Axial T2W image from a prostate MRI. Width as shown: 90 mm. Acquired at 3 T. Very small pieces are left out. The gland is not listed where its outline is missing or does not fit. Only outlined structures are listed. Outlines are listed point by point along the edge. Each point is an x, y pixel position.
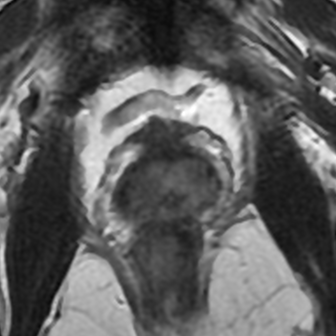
This slice is at the mid-gland. Position of the prostate gland: outline 155,117 214,127 230,143 236,189 214,230 127,242 100,226 97,188 109,160. Position of the central gland: outline 157,150 208,159 222,180 218,208 166,224 128,220 117,207 122,174. The periprostatic fat is at outline 137,57 206,67 230,78 251,110 258,168 252,183 239,188 237,146 228,132 156,118 109,161 91,223 72,193 72,110 90,83. It lies anterior to and on both sides of the gland, more on the right. Its area is about 1.1 times that of the gland on this slice. This slice has no outlined lesion. About 45% of the gland's area here is central gland.